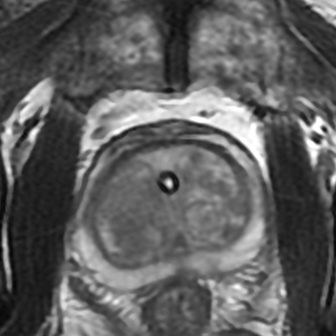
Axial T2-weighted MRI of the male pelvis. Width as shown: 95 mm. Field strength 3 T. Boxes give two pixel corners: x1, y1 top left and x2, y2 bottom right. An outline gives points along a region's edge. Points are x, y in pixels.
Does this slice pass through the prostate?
Yes.
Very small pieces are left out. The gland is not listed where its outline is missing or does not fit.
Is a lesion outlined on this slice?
Yes, one.
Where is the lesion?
Outline 137,157 158,175 156,220 142,234 110,234 98,211 110,178.
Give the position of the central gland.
Outline 174,137 216,137 243,162 252,230 224,253 121,271 90,233 100,181 124,153.
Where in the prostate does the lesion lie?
In the right central gland.
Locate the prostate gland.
Outline 158,132 221,132 251,155 270,201 267,250 227,280 103,290 72,245 74,206 92,167 118,143.
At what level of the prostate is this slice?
Mid-gland.
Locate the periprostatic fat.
Outline 211,81 246,95 264,118 274,188 251,156 220,133 159,133 119,143 92,168 83,190 73,193 78,120 92,96 107,86 168,90.